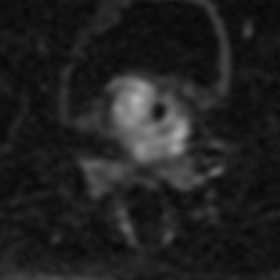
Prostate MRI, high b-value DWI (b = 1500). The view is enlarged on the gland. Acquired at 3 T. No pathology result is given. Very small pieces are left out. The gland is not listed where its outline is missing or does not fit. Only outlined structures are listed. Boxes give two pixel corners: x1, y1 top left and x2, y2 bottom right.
- The prostate is at box x1=94 y1=69 x2=206 y2=170.
- The lesion (right side of the gland): box x1=109 y1=76 x2=159 y2=134. It occupies about 25% of the gland on this slice. It is hyperintense to the adjacent prostate tissue.